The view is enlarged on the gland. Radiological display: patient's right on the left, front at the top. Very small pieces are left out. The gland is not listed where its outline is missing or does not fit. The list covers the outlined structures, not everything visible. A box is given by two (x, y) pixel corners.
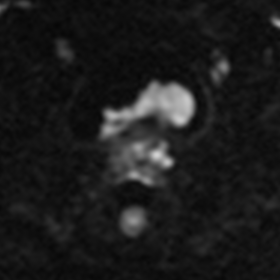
- Axial diffusion-weighted MRI of the prostate (b = 1500 s/mm²).
- The prostate gland is at box (96, 77)-(204, 193).
- The lesion lies in the anterior gland on both sides of the midline, in 2 parts on this slice: box (96, 77)-(204, 139); box (144, 145)-(180, 175). It takes up about 55% of the gland's cross-section. It is markedly hyperintense to the adjacent prostate tissue.